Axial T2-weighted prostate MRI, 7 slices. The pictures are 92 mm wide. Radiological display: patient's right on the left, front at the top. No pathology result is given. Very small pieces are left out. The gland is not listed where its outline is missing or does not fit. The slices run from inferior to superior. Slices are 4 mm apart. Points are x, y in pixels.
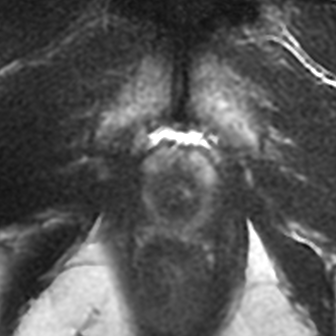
Picture 1, apex. Position of the central gland: (177, 193).
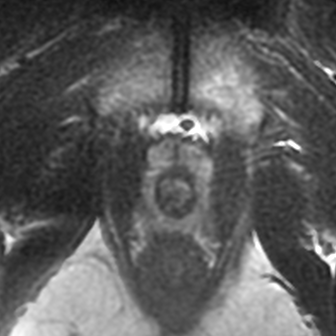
Picture 2, apex. The central gland is at (175, 191).
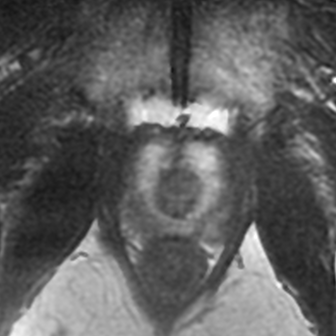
Picture 3, mid-gland. The central gland is at (180, 189). The lesion is in the right posterior peripheral zone, at (150, 211).
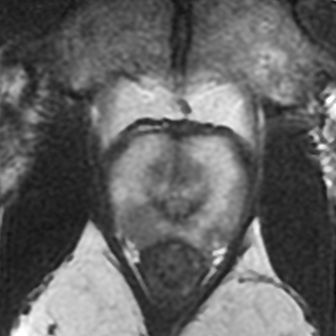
Picture 4, mid-gland. Position of the central gland: (178, 180). The lesion is in the right posterior peripheral zone, at (137, 220).
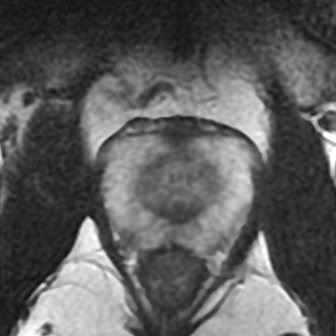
Picture 5, mid-gland. Central gland: (175, 187).
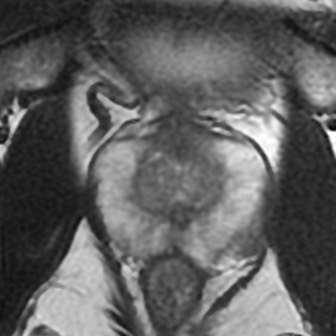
Picture 6. Central gland: (180, 176).
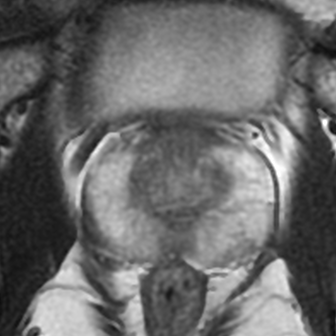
Picture 7. The central gland is at (172, 181).
Largest cross-section on picture 7: 54 x 41 mm (transverse x anteroposterior). The lesion: right posterior peripheral zone, mid-gland, outlined on pictures 3 to 4, largest on picture 4 (13 x 10 mm), about 0.7 mL; mildly hypointense to the adjacent tissue on picture 4. The outlined periprostatic adipose tissue has a volume of about 12 mL, 0.4 times that of the gland.